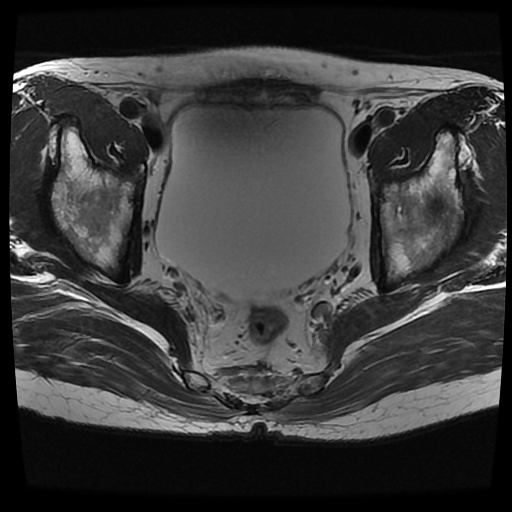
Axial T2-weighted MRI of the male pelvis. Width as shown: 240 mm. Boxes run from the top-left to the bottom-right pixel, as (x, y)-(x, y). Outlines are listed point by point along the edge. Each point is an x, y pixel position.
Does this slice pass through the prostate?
No. The slice lies above the base of the gland.